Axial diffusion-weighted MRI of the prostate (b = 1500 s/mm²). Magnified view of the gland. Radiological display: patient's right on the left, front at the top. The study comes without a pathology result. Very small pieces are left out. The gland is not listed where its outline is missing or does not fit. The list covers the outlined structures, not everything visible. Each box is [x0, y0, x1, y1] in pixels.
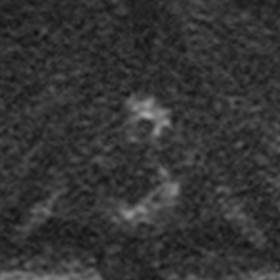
The prostate gland is at box [115, 86, 185, 154]. The lesion is in the left side of the gland, crossing the midline, at box [130, 94, 177, 141]. It takes up about 40% of the gland's cross-section. It is markedly hyperintense to the adjacent prostate tissue.